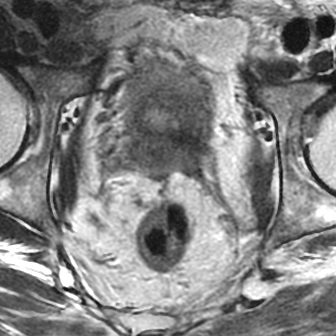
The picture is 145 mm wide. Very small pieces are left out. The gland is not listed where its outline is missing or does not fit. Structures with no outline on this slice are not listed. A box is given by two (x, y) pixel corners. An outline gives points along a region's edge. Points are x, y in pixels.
Axial T2-weighted MRI of the prostate. The slice passes through the prostate at the mid-gland. The prostate is at box (116, 77)-(219, 183). The periprostatic fat appears in 2 pieces: outline (117, 53) (127, 54) (129, 72) (121, 119) (113, 136) (114, 174) (103, 192) (101, 230) (87, 246) (78, 233) (73, 183) (88, 110) (105, 68); outline (214, 72) (241, 76) (246, 91) (246, 121) (262, 153) (258, 226) (251, 233) (242, 232) (237, 226) (219, 166) (223, 114) (215, 88) (207, 80). It lies on both sides of the gland. Fat-to-gland area ratio on this slice: about 1.2. The lesion is in the gland on both sides of the midline, at box (130, 86)-(213, 178). Size on this slice: 41 x 33 mm. It occupies about 55% of the gland on this slice. Relative to the tissue around it, it is mildly hypointense.